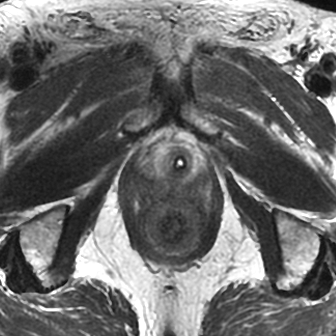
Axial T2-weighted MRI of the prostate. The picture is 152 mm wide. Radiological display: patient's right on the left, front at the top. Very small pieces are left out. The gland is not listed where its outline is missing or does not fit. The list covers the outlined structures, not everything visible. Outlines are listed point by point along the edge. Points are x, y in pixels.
The slice passes through the prostate at the apex. Position of the prostate gland: outline 166,136 183,138 203,153 203,169 194,181 174,185 148,174 145,156. The periprostatic fat is at outline 159,127 187,127 198,135 197,143 179,136 172,136 144,146 144,138 147,134. It lies anterior to the gland. In the midline the fat in front of the gland is 4 mm thick. No lesion is outlined on this slice.